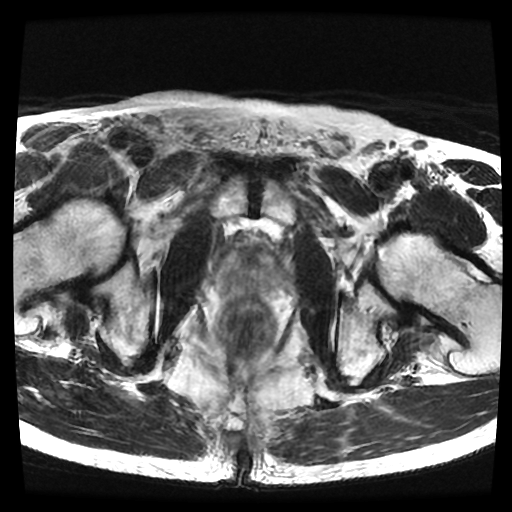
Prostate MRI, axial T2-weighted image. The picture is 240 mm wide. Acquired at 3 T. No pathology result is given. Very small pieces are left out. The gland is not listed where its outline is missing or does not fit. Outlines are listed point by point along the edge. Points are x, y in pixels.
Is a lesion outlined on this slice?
Yes, one.
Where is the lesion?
Outline 236,267 238,269 249,270 254,274 263,277 267,280 268,287 257,291 246,291 242,293 231,292 229,290 228,273.
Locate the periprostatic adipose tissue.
Outline 240,213 270,216 282,221 286,225 283,239 277,240 267,233 247,231 239,231 227,237 221,228 221,219 226,215.
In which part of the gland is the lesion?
In the posterior gland on both sides of the midline.
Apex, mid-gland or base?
Apex.
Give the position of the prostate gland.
Outline 248,234 264,234 279,245 288,288 278,295 223,298 209,288 208,277 226,248.